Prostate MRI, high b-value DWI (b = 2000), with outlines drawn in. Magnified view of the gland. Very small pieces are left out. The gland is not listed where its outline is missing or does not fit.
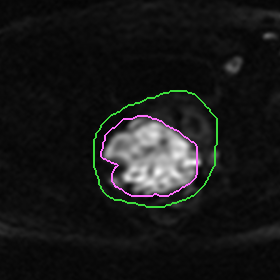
The green line outlines the prostate. Magenta: a lesion in the gland on both sides of the midline.